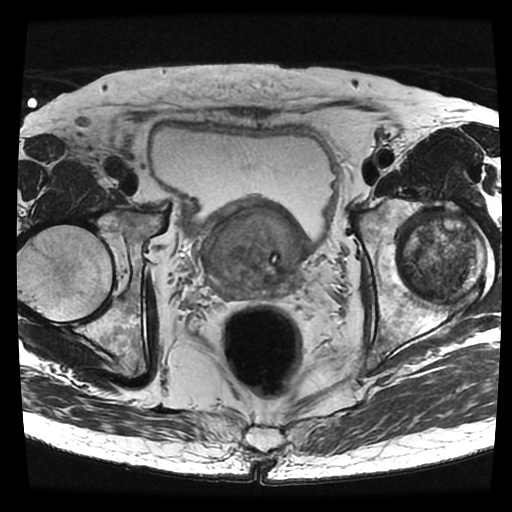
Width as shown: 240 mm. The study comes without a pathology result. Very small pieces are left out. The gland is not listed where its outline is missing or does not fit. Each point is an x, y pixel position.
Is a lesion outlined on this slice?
Yes, one.
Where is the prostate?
(255, 253).
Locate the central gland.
(245, 252).
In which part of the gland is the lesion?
In the left anterior gland.
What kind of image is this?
Prostate MRI, axial T2-weighted image.
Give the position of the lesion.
(282, 235).